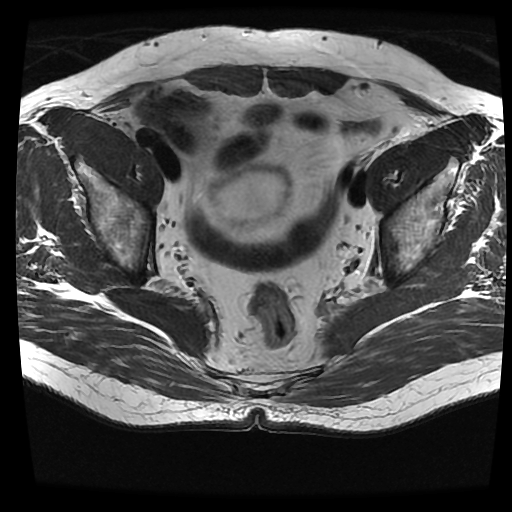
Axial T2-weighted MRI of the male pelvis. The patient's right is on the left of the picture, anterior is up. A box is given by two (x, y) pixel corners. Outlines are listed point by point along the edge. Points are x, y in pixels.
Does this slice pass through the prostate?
The prostate is not on this slice. The slice is superior to the prostate base.